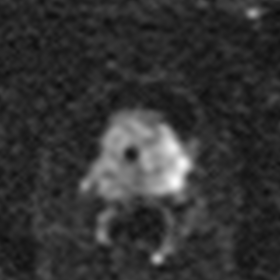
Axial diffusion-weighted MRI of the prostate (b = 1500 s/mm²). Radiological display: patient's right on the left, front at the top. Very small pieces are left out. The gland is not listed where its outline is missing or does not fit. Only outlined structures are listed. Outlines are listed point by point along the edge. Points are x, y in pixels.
- The prostate is at outline 112,96 145,96 194,124 205,149 201,186 183,200 151,201 124,215 69,189 69,177 90,151 97,111.
- The lesion is in the left side of the gland, at outline 154,117 166,117 180,124 187,135 198,163 198,182 187,193 157,193 156,186 163,174 163,150 150,127. It is hyperintense to the adjacent prostate tissue.